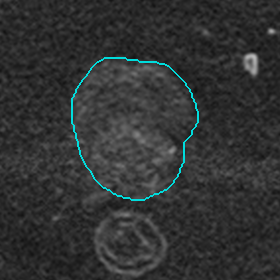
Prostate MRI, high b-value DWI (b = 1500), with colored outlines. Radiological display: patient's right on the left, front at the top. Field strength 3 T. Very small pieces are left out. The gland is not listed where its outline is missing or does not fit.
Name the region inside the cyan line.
The prostate gland.